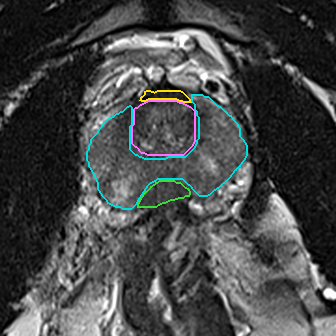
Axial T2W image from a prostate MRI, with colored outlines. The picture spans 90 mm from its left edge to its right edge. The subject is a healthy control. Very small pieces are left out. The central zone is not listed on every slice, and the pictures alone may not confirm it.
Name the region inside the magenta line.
The transition zone (TZ).
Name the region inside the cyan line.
The peripheral zone.
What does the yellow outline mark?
The anterior fibromuscular stroma.
About 25% of the gland's area here is transition zone.